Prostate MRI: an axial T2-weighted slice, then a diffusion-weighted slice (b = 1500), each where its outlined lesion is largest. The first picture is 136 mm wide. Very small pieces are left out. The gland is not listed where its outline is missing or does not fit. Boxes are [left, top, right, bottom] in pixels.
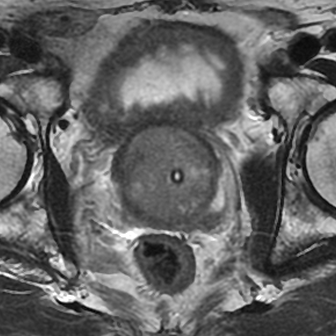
T2: lesion at box [122, 129, 183, 220].
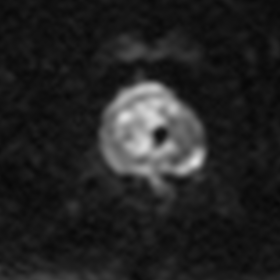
DWI: lesion at box [94, 80, 209, 180].
The lesion outlined on T2 is in the right central gland and measures 38 x 23 mm. The lesion outlined on DWI is in the gland on both sides of the midline.